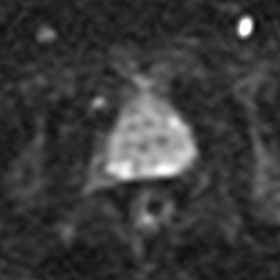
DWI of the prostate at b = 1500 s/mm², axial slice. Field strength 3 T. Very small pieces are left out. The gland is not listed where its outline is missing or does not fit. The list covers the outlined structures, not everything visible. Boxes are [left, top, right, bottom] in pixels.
Findings: Prostate gland: box [97, 68, 201, 182]. No lesion is outlined on this slice.